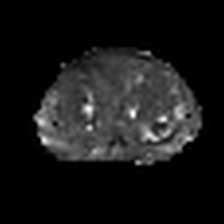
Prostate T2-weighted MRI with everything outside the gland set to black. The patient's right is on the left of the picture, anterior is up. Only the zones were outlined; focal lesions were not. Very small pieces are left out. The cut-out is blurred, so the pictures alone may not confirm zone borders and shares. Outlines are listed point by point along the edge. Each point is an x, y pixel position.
Picture 1. Position of the central gland: outline (96, 47) (135, 47) (169, 63) (194, 92) (194, 112) (182, 129) (153, 145) (78, 145) (62, 137) (53, 120) (53, 85) (63, 63).
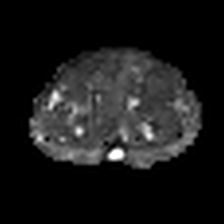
Picture 2. The central gland is at outline (104, 47) (148, 51) (182, 72) (194, 112) (177, 137) (153, 145) (59, 145) (38, 129) (34, 99) (58, 67).
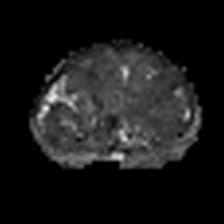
Picture 3. The central gland is at outline (118, 39) (162, 52) (186, 69) (194, 85) (194, 120) (161, 145) (74, 149) (53, 144) (33, 108) (46, 76) (70, 52).
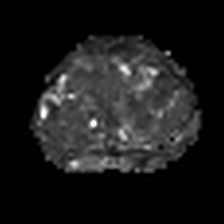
Picture 4. Central gland: outline (90, 36) (142, 36) (186, 69) (199, 104) (169, 145) (137, 157) (78, 153) (38, 125) (34, 107) (46, 76).
- About 80% of the outlined gland is central gland.